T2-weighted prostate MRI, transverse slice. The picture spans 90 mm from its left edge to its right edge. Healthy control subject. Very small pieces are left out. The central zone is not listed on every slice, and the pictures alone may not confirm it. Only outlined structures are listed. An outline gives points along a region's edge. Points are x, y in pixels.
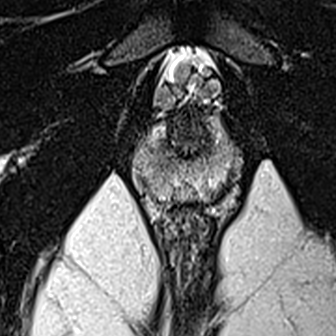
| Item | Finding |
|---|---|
| Peripheral zone | outline (215, 117) (233, 141) (233, 167) (226, 191) (200, 206) (166, 205) (153, 199) (134, 173) (138, 149) (149, 132) (164, 123) (172, 151) (179, 158) (202, 160) (213, 147) |
| Anterior fibromuscular stroma | outline (184, 113) (201, 113) (203, 118) (190, 119) (185, 122) (172, 120) |